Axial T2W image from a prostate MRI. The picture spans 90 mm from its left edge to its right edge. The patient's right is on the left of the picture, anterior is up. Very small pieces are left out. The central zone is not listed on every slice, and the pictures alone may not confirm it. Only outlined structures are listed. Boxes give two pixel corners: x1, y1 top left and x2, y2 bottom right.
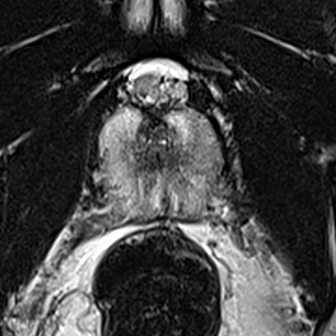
Peripheral zone: right part box x1=101 y1=114 x2=157 y2=215; left part box x1=168 y1=110 x2=220 y2=216. Transition zone: box x1=133 y1=121 x2=185 y2=172. Position of the anterior fibromuscular stroma: box x1=144 y1=108 x2=170 y2=121. On this slice the prostate is 32 mm wide and 29 mm front to back. The transition zone makes up about 20% of the gland's cross-section. The peripheral zone has higher T2 signal than the transition zone.